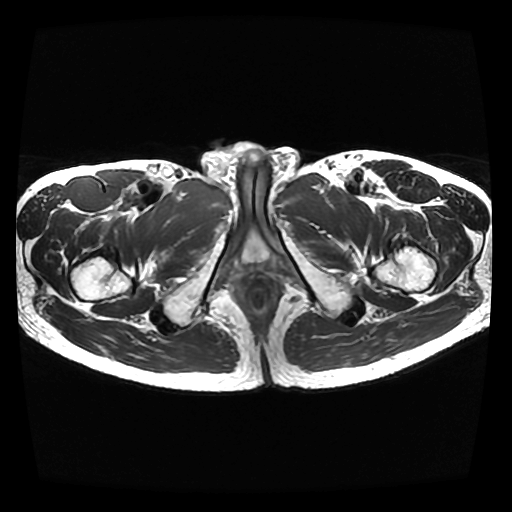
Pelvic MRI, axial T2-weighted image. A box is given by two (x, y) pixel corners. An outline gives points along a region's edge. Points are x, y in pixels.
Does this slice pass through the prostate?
No. The slice is inferior to the prostate apex.